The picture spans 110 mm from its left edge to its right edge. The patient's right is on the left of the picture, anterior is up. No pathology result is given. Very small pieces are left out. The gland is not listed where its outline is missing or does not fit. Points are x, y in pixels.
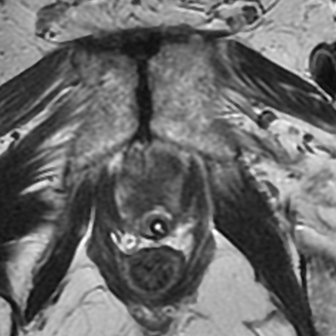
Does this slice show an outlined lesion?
No.
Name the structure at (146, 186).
The prostate.
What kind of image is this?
Axial T2-weighted MRI of the prostate.
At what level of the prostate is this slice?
Apex.